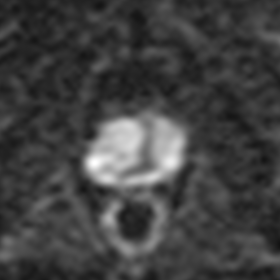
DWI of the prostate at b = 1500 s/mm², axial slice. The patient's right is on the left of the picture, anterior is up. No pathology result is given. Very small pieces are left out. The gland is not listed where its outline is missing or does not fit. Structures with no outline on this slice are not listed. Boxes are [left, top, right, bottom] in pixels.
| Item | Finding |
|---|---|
| Prostate | box [68, 105, 200, 197] |
| Lesion | none outlined |